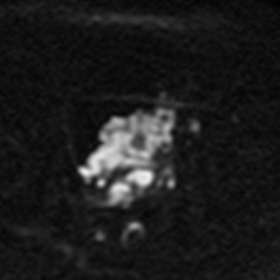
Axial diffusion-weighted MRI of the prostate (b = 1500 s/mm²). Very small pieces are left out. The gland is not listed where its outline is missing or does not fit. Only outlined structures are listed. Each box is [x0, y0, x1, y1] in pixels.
Findings: Prostate gland: box [77, 111, 172, 204]. The lesion is in the gland on both sides of the midline, in 2 parts on this slice, at box [77, 111, 172, 177]; box [103, 168, 165, 204]. It occupies about 95% of the gland on this slice.